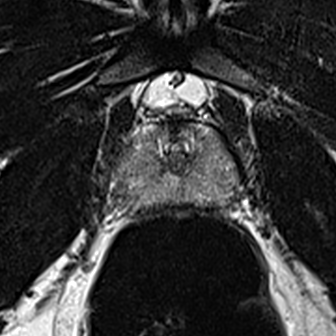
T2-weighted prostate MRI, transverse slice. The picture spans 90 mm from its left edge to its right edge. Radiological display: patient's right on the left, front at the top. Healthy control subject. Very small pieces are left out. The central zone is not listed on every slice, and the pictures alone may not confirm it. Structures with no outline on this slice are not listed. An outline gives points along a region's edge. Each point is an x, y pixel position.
{"peripheral zone": "outline 149,126 159,127 153,158 175,176 189,176 200,163 203,143 196,126 220,133 231,146 239,169 239,194 220,211 181,204 145,208 127,202 118,187 119,163 127,145", "transition zone": "outline 169,128 197,134 199,166 186,177 168,173 156,157", "anterior fibromuscular stroma (AFMS)": "outline 172,120 188,120 190,125 187,127 164,126 165,122", "gland size": "32 x 24 mm (transverse x anteroposterior)", "transition zone share": "about 20% of the gland's area", "peripheral zone signal": "hyperintense to the transition zone"}